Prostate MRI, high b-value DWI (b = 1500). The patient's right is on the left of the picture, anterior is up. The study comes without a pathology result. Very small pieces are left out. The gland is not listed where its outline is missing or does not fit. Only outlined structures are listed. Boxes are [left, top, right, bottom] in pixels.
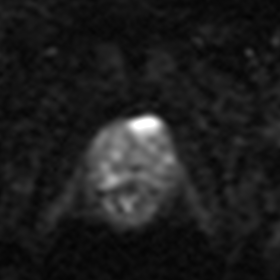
Prostate gland: box [79, 107, 187, 200]. The lesion is in the left anterior gland, crossing the midline, at box [120, 114, 171, 155]. Relative to the tissue around it, it is hyperintense.